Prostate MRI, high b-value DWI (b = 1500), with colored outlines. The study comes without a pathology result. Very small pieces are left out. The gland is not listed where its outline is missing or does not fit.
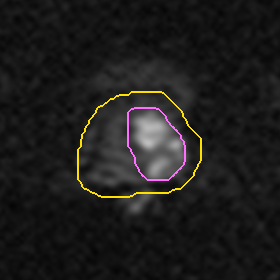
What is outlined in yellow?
The prostate.
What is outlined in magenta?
A lesion in the left side of the gland, crossing the midline.
Relative to the tissue around it, the lesion is markedly hyperintense.